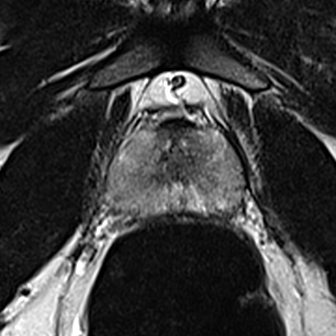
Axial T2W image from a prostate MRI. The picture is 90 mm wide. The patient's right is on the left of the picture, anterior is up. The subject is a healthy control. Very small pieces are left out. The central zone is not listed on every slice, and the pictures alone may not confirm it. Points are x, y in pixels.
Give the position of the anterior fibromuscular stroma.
(168, 122).
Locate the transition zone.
(181, 159).
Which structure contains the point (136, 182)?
The peripheral zone (PZ).